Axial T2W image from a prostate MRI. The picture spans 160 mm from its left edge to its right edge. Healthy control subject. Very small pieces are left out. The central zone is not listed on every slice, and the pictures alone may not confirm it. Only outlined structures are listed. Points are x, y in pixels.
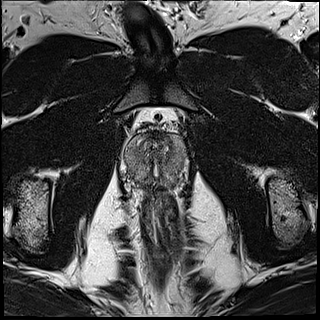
Peripheral zone: right part (139, 170); left part (173, 170). Position of the transition zone (TZ): (155, 151). Anterior fibromuscular stroma: (155, 133). About 30% of the gland's area here is transition zone.